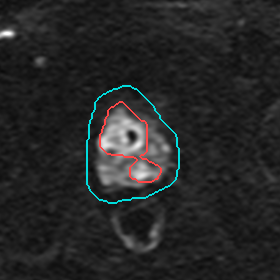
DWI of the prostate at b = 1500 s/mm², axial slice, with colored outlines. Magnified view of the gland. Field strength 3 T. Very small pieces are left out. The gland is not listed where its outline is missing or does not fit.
- Outlined in cyan: the prostate gland.
- Outlined in red: a lesion in the gland on both sides of the midline.
Relative to the tissue around it, the lesion is markedly hyperintense.